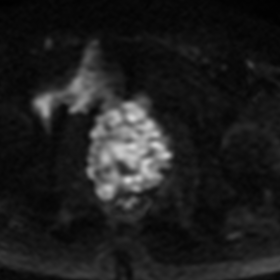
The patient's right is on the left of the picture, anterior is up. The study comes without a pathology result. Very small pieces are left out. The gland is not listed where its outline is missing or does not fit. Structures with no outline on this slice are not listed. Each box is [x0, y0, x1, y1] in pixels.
{"study": "Axial diffusion-weighted MRI of the prostate (b = 1500 s/mm²)", "prostate gland": "box [80, 97, 179, 208]", "lesion": "gland on both sides of the midline; box [89, 104, 172, 201]; about 70% of the gland's cross-section"}